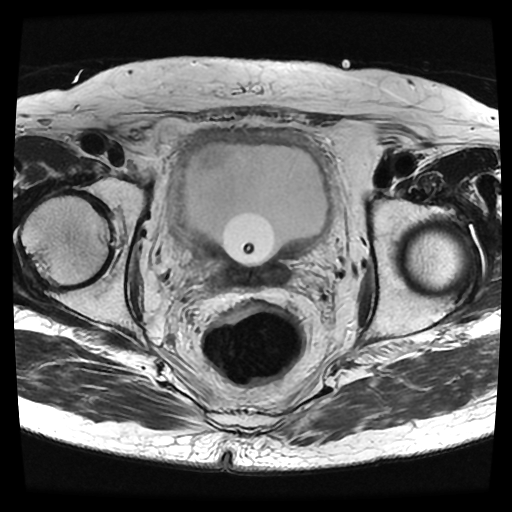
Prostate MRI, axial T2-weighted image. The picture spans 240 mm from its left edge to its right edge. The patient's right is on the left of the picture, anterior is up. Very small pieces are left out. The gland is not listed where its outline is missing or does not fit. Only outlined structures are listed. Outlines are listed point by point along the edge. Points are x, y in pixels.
The lesion is in the prostate region, across the midline, at outline 269,260 291,263 295,268 294,280 276,291 229,289 222,283 222,269 226,264 259,265. It measures 35 x 14 mm.